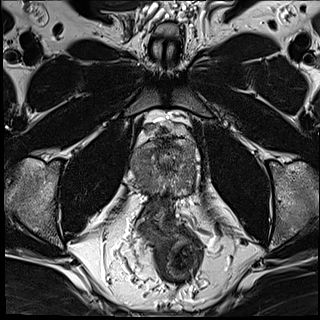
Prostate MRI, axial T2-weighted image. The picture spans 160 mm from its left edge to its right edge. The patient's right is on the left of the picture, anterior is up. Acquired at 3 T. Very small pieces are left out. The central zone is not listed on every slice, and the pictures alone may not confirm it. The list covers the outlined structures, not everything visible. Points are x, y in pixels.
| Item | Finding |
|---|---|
| Peripheral zone | right (145, 173); left (185, 180) |
| Transition zone | (167, 160) |
| Anterior fibromuscular stroma | (166, 142) |